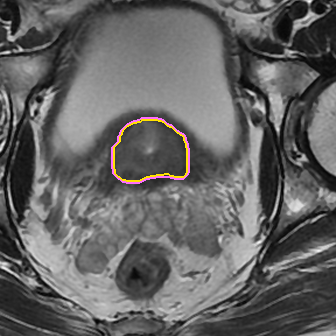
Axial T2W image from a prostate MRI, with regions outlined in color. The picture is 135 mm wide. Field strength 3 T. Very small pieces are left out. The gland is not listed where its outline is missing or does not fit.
Yellow: the central gland. Magenta: the prostate.
Level: base.